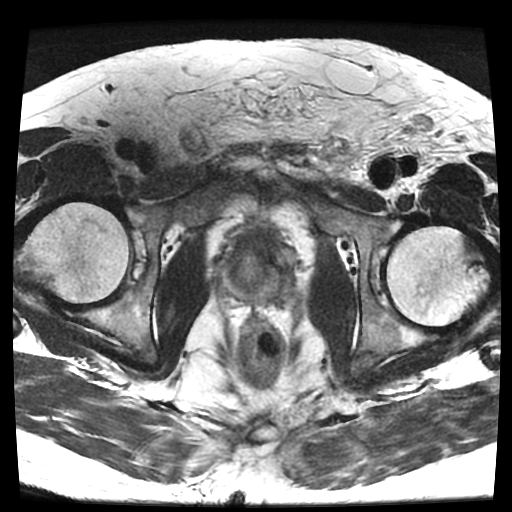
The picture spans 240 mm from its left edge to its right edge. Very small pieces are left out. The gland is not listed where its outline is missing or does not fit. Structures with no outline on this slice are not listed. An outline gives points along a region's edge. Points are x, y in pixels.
Findings: Prostate MRI, axial T2-weighted image. Position of the prostate: outline 259,222 278,227 303,249 300,297 287,313 236,302 213,282 212,263 223,240 236,229. Periprostatic adipose tissue: outline 237,190 252,192 264,202 273,202 284,194 294,195 304,200 310,207 317,226 319,251 307,303 301,296 301,275 305,263 304,247 295,235 270,218 251,219 230,230 217,247 208,277 204,279 204,241 207,226 223,201. It lies anterior to and on both sides of the gland. In the midline the fat in front of the gland is 8 mm thick. Its area is about 0.7 times that of the gland on this slice. The lesion lies in the left side of the gland, crossing the midline: outline 248,231 270,231 279,234 299,252 295,294 285,308 275,308 271,305 279,274 278,269 261,254 235,250 236,238. Size on this slice: 40 x 25 mm. It takes up about 35% of the gland's cross-section. It is mildly hypointense to the adjacent prostate tissue. On this slice the prostate is 43 mm wide and 43 mm front to back.